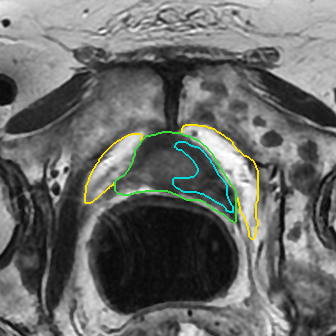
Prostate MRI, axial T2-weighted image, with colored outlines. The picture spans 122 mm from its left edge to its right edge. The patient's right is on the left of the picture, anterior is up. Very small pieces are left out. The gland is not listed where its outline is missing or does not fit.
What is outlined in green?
The prostate gland.
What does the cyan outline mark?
A lesion in the left side of the gland.
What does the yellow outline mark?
The periprostatic fat.
Relative to the tissue around it, the lesion is hypointense. On this slice the prostate is 44 mm wide and 32 mm front to back.